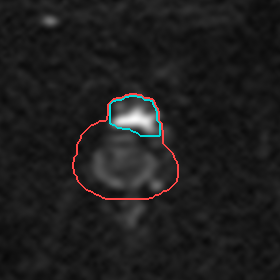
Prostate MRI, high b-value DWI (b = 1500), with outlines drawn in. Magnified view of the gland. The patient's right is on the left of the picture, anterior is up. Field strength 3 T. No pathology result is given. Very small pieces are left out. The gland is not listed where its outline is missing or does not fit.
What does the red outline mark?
The prostate.
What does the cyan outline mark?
A lesion in the left anterior gland, crossing the midline.
Relative to the tissue around it, the lesion is markedly hyperintense.